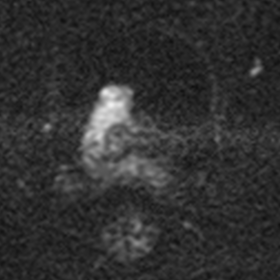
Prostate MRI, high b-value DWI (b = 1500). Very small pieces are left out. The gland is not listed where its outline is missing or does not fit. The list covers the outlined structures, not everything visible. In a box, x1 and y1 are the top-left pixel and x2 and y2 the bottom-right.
Findings: The prostate is at box x1=74 y1=74 x2=187 y2=192. The lesion lies in the right side of the gland: box x1=78 y1=79 x2=140 y2=168. It occupies about 35% of the gland on this slice. Relative to the tissue around it, it is markedly hyperintense.